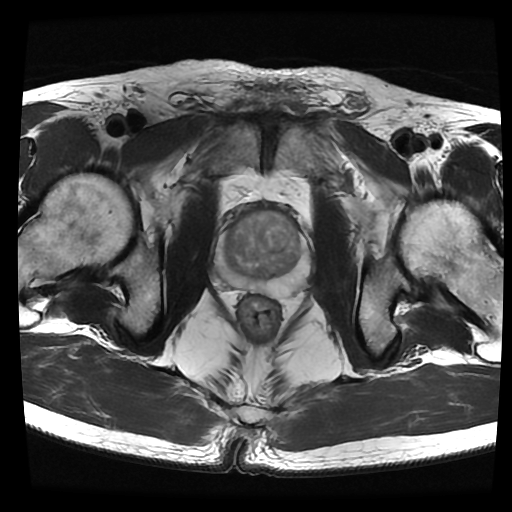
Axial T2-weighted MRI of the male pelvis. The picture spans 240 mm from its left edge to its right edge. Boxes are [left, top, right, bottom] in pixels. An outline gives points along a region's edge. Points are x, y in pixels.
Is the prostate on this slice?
Yes.
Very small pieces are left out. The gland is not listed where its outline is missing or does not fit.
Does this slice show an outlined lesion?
No.
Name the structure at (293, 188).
The periprostatic fat.
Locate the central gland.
(263, 243).
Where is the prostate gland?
(264, 248).
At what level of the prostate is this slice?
Mid-gland.